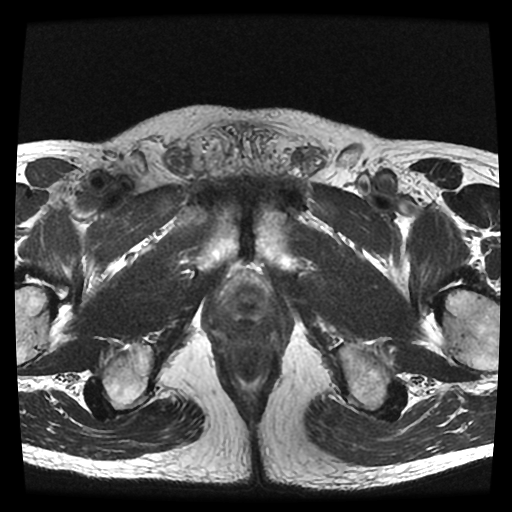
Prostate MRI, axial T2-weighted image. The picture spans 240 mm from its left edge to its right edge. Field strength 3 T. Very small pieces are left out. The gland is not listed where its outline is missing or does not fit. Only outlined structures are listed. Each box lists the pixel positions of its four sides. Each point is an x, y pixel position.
- Level: apex.
- The prostate is at box left=221, top=269, right=271, bottom=320.
- Position of the periprostatic fat: (233, 269). It is outlined anterior to the prostate.
- This slice has no outlined lesion.